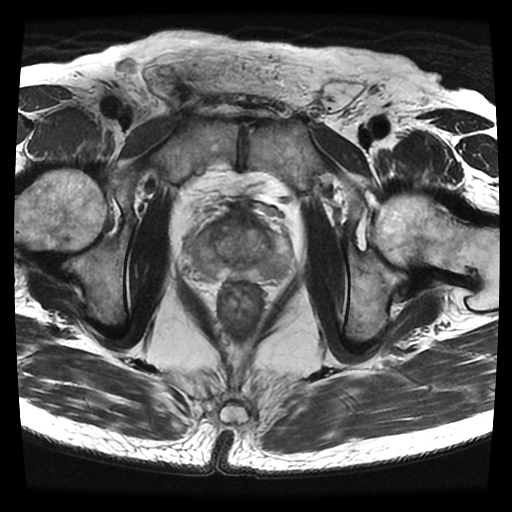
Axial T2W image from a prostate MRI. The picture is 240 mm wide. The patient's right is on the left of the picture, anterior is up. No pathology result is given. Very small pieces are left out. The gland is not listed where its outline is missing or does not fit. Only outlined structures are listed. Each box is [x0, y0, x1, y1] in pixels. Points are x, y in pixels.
Level: mid-gland. Prostate: box [184, 204, 296, 285]. Periprostatic adipose tissue: (218, 183). It is outlined anterior to and on both sides of the prostate. Anterior midline fat thickness: 13 mm. Lesion 1 is in the right side of the gland, at box [190, 222, 229, 278]. It measures 27 x 18 mm. Lesion 2 (left posterior gland): (275, 264). Size on this slice: 17 x 14 mm. On this slice the prostate is 52 mm wide and 38 mm front to back.